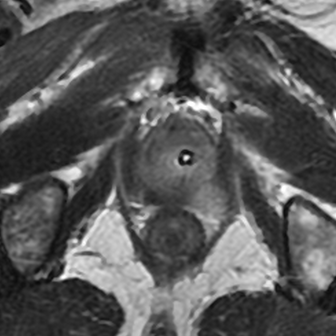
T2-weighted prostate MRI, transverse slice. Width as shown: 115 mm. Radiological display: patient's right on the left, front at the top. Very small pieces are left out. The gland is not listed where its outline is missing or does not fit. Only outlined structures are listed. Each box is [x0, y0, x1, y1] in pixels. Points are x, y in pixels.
- Level: apex.
- Prostate: box [126, 117, 229, 213].
- Position of the periprostatic adipose tissue: (170, 105). It is outlined anterior to the prostate. Anterior midline fat thickness: 8 mm.
- This slice has no outlined lesion.
- The gland measures 35 mm transverse by 33 mm anteroposterior on this slice.